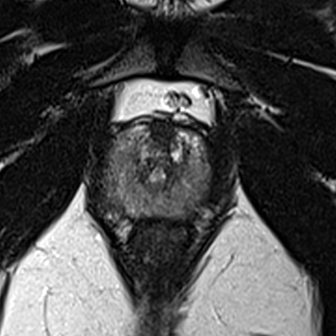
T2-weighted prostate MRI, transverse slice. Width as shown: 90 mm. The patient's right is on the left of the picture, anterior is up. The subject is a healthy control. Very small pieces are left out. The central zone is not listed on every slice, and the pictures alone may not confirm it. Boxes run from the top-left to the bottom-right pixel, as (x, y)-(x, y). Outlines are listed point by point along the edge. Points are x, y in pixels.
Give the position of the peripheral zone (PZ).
Outline (143, 126) (147, 138) (136, 151) (136, 171) (140, 181) (152, 189) (170, 189) (193, 168) (192, 147) (179, 130) (192, 132) (210, 152) (205, 196) (182, 221) (128, 215) (106, 195) (102, 181) (106, 149) (121, 130).
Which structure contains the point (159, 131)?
The anterior fibromuscular stroma.
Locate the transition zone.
Box (136, 141)-(194, 189).